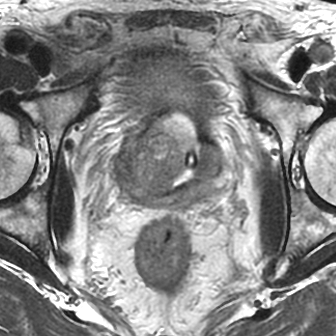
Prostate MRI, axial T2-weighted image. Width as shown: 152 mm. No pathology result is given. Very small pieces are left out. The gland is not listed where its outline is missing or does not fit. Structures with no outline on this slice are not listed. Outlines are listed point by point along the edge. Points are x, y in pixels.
- Prostate: outline (166, 108) (186, 110) (206, 124) (224, 149) (224, 169) (196, 204) (176, 211) (149, 210) (132, 201) (117, 184) (114, 150) (126, 129).
- The periprostatic fat appears in 2 pieces: outline (105, 107) (126, 113) (110, 161) (111, 180) (122, 206) (97, 223) (88, 247) (87, 278) (80, 283) (73, 281) (69, 266) (74, 223) (70, 165) (87, 121); outline (239, 104) (248, 106) (266, 151) (264, 253) (251, 262) (240, 262) (234, 257) (230, 231) (229, 153) (211, 121) (215, 115). It is outlined on both sides of the prostate.
- The lesion is in the right side of the gland, at outline (141, 125) (172, 132) (182, 158) (167, 184) (132, 195) (116, 177) (116, 151) (123, 134). Size on this slice: 33 x 28 mm. It takes up about 40% of the gland's cross-section. Relative to the tissue around it, it is mildly hypointense.